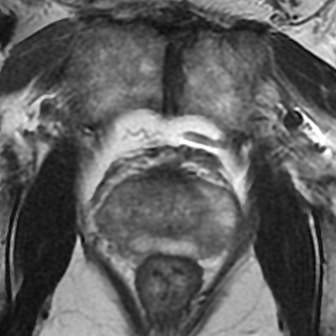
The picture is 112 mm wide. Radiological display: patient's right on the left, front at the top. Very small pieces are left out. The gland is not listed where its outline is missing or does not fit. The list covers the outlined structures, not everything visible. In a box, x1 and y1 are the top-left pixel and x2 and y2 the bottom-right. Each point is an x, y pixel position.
Findings: Axial T2W image from a prostate MRI. This slice is at the mid-gland. Position of the prostate gland: box x1=83 y1=144 x2=244 y2=261. Periprostatic fat: (142, 127). It lies anterior to and on both sides of the gland. In the midline the fat in front of the gland is 8 mm thick. Lesion 1 is in the right side of the gland, at (115, 214). It measures 27 x 17 mm. Lesion 2 (left posterior gland): (211, 234). Size on this slice: 14 x 12 mm. On this slice the prostate is 53 mm wide and 39 mm front to back.